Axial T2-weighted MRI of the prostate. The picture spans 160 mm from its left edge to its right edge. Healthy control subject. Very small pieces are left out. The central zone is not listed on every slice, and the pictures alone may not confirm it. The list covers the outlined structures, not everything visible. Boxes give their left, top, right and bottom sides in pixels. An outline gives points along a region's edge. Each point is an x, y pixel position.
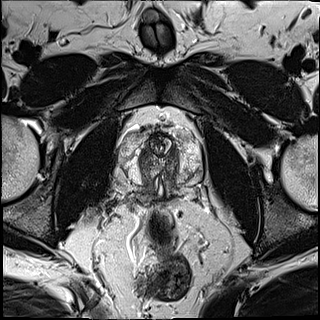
The peripheral zone lies on both sides: on the right at box left=118, top=130, right=150, bottom=185; on the left at outline (177, 126) (191, 131) (200, 147) (204, 179) (193, 185) (182, 186) (176, 180) (181, 170) (177, 143) (163, 129). The transition zone (TZ) is at box left=140, top=132, right=179, bottom=169. Position of the central zone: box left=144, top=170, right=177, bottom=187. The gland measures 43 mm transverse by 31 mm anteroposterior on this slice. About 30% of the gland's area here is transition zone. The peripheral zone is hyperintense to the transition zone.